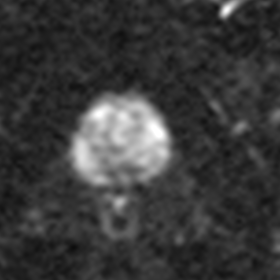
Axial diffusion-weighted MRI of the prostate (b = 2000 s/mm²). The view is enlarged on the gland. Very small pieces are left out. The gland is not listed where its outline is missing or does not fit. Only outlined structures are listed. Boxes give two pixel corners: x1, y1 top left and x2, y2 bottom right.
The prostate is at box x1=65 y1=91 x2=175 y2=190. No lesion is outlined on this slice.